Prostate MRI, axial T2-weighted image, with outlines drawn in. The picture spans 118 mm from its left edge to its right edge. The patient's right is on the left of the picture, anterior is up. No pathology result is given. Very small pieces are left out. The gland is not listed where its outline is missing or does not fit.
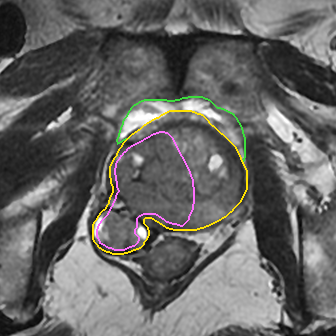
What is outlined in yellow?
The prostate.
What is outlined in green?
The periprostatic adipose tissue.
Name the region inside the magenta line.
A lesion in the right side of the gland, crossing the midline.
The slice passes through the prostate at the mid-gland. The lesion is mildly hypointense to the adjacent prostate tissue.